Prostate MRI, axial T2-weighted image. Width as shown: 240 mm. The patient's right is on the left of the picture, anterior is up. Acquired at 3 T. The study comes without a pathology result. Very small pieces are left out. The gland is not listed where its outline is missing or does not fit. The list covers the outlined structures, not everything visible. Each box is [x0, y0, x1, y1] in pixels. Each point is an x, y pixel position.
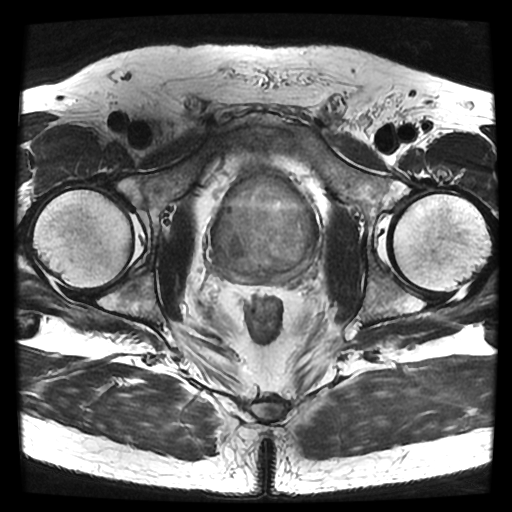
Findings: Level: mid-gland. Position of the prostate gland: box [201, 167, 321, 291]. Central gland: (260, 225). The lesion is in the right posterior central gland, at (235, 249). Size on this slice: 13 x 8 mm. It is mildly hypointense to the adjacent prostate tissue. About 65% of the gland's area here is central gland.